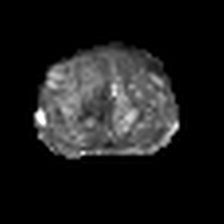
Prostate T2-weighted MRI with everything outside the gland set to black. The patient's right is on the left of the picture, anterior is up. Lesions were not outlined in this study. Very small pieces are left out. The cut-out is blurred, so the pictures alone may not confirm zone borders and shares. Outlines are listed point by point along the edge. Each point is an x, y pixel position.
Picture 1. The peripheral zone (PZ) is at outline (35, 114) (56, 139) (64, 140) (72, 147) (98, 147) (105, 143) (112, 143) (119, 147) (141, 147) (157, 139) (164, 129) (171, 125) (171, 119) (176, 114) (179, 116) (179, 129) (172, 137) (171, 142) (154, 155) (84, 155) (79, 159) (67, 159) (62, 155) (55, 155) (38, 138) (38, 131) (34, 125).
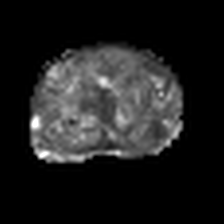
Picture 2. Position of the peripheral zone (PZ): outline (31, 122) (38, 130) (38, 136) (49, 147) (78, 147) (84, 151) (90, 151) (105, 143) (119, 147) (157, 147) (164, 140) (171, 138) (172, 129) (181, 122) (182, 131) (179, 137) (172, 139) (171, 145) (158, 155) (147, 155) (142, 159) (118, 159) (113, 155) (96, 155) (82, 163) (48, 163) (40, 159) (31, 147).
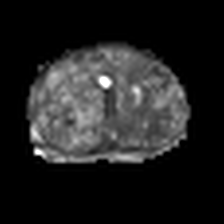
Picture 3. Peripheral zone (PZ): outline (31, 129) (49, 147) (68, 155) (90, 155) (100, 147) (161, 147) (168, 140) (178, 139) (179, 133) (185, 129) (187, 135) (185, 139) (179, 140) (177, 147) (141, 163) (111, 163) (106, 159) (100, 159) (94, 163) (48, 163) (35, 154) (34, 146) (30, 141).
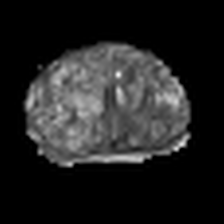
Picture 4. Peripheral zone (PZ): outline (184, 132) (190, 133) (185, 147) (169, 155) (154, 155) (141, 163) (76, 163) (70, 167) (61, 167) (39, 154) (39, 148) (42, 147) (49, 148) (56, 155) (98, 155) (112, 147) (125, 147) (131, 151) (149, 151) (155, 147) (168, 147) (172, 140) (177, 139).
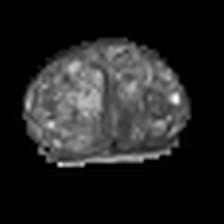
Picture 5. Position of the peripheral zone (PZ): outline (177, 137) (179, 144) (169, 155) (141, 163) (88, 163) (82, 167) (61, 167) (47, 162) (39, 154) (39, 148) (56, 155) (94, 155) (112, 147) (165, 147).
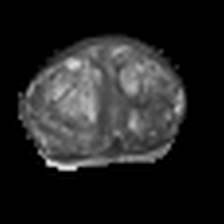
Picture 6. Peripheral zone (PZ): outline (170, 144) (170, 151) (153, 163) (111, 163) (105, 167) (80, 167) (73, 171) (61, 171) (47, 166) (40, 153) (63, 155) (68, 159) (82, 159) (87, 155) (105, 155) (112, 147) (125, 147) (131, 151) (153, 151).
Summary: The central gland accounts for about 90% of the outlined gland volume. The peripheral zone accounts for about 10% of the outlined gland volume.